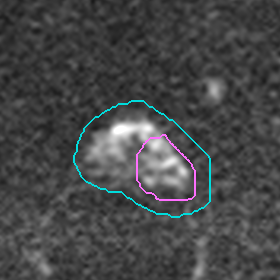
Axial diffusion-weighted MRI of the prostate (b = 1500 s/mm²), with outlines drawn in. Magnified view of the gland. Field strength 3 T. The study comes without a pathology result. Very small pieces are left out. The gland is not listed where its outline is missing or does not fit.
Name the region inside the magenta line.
A lesion in the left side of the gland.
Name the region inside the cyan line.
The prostate gland.
The lesion is hyperintense to the adjacent prostate tissue.